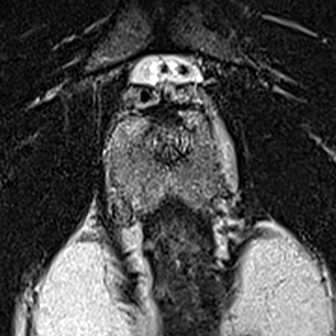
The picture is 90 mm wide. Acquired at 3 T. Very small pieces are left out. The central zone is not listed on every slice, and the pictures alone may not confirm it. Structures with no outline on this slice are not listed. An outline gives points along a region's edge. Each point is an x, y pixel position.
Findings: T2-weighted prostate MRI, transverse slice. Peripheral zone: outline (187, 111) (202, 115) (217, 140) (215, 191) (202, 208) (187, 208) (180, 197) (172, 197) (149, 216) (136, 216) (111, 165) (114, 131) (133, 117) (145, 117) (142, 149) (160, 165) (182, 167) (193, 156). Position of the anterior fibromuscular stroma (AFMS): outline (168, 109) (180, 113) (179, 124) (157, 124) (152, 121) (151, 113).